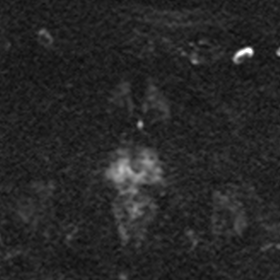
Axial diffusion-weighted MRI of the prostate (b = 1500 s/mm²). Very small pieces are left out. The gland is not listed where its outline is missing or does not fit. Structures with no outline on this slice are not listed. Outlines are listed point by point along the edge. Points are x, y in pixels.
- The prostate is at outline (119, 140) (157, 142) (162, 149) (165, 162) (177, 176) (175, 193) (131, 205) (117, 205) (109, 199) (97, 184) (95, 168) (100, 158) (109, 153) (112, 144).
- The lesion lies in the right side of the gland: outline (124, 153) (129, 154) (135, 168) (145, 176) (145, 185) (140, 194) (115, 193) (107, 185) (106, 170). It occupies about 30% of the gland on this slice. Relative to the tissue around it, it is markedly hyperintense.